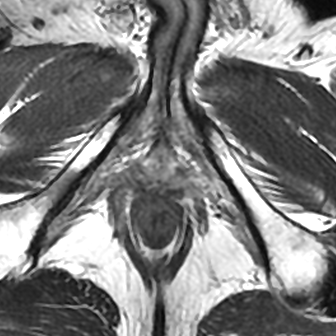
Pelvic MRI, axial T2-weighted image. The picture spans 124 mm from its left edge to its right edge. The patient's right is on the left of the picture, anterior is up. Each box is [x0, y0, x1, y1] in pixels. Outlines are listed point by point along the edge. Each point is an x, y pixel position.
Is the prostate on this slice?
The prostate is not on this slice. The slice lies below the apex of the gland.